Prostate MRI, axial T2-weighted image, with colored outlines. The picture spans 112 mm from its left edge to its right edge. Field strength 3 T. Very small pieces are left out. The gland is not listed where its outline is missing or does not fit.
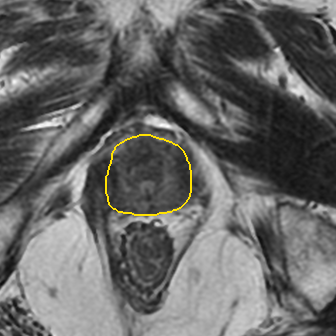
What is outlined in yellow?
The prostate gland.
This slice is at the apex.